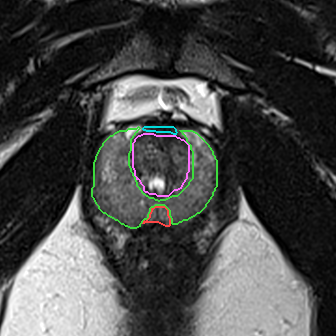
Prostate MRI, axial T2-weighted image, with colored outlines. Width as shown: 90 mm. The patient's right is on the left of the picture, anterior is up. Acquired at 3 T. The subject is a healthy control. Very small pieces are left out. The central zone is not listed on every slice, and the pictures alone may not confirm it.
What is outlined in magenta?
The transition zone.
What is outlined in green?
The peripheral zone (PZ).
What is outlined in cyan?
The anterior fibromuscular stroma.
The gland measures 34 mm transverse by 28 mm anteroposterior on this slice. The transition zone makes up about 30% of the gland's cross-section. The peripheral zone has higher T2 signal than the transition zone.